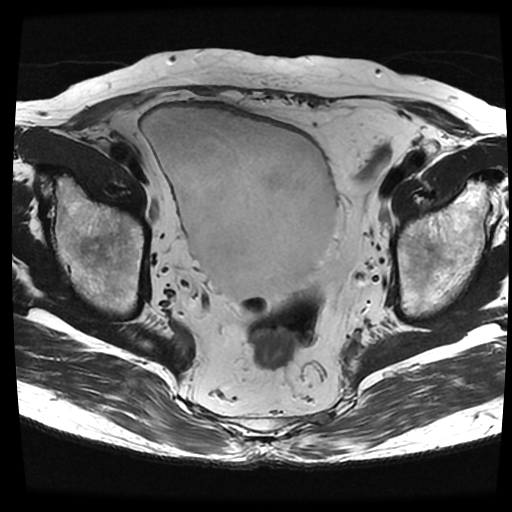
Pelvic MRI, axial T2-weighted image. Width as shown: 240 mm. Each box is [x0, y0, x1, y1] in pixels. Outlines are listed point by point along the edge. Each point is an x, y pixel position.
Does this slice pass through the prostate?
The prostate is not on this slice. The slice is superior to the prostate base.